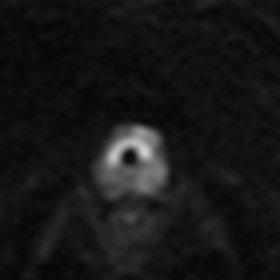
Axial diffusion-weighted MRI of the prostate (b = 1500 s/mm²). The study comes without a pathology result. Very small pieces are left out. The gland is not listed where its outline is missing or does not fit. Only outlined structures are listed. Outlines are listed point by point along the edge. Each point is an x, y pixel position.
The prostate gland is at outline (131, 114) (152, 114) (166, 127) (174, 188) (157, 205) (110, 209) (87, 192) (83, 159) (99, 130). This slice has no outlined lesion.